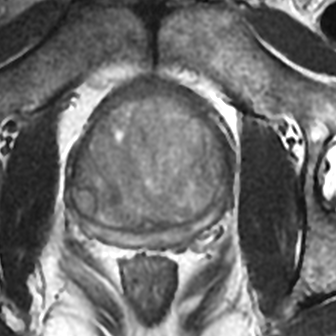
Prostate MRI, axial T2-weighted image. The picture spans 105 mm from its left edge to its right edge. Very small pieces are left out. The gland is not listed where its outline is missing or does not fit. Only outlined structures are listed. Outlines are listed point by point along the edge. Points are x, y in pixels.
The slice passes through the prostate at the mid-gland. Prostate: outline (140, 75) (167, 75) (193, 90) (237, 145) (225, 214) (185, 244) (161, 251) (105, 245) (81, 232) (59, 201) (59, 172) (84, 119) (111, 89). Central gland: outline (137, 98) (173, 99) (202, 117) (224, 167) (201, 217) (152, 232) (118, 232) (80, 216) (73, 175) (77, 149) (101, 111). Position of the periprostatic adipose tissue: outline (130, 61) (180, 61) (215, 76) (238, 108) (244, 143) (235, 143) (192, 90) (166, 76) (141, 76) (119, 85) (93, 108) (59, 158) (57, 119) (69, 95) (88, 79). It lies anterior to and on both sides of the gland. In the midline the fat in front of the gland is 5 mm thick. The lesion lies in the right posterior central gland: outline (103, 175) (111, 175) (122, 189) (122, 203) (117, 208) (106, 207) (102, 202). Size on this slice: 11 x 6 mm. On this slice the prostate is 55 mm wide and 54 mm front to back.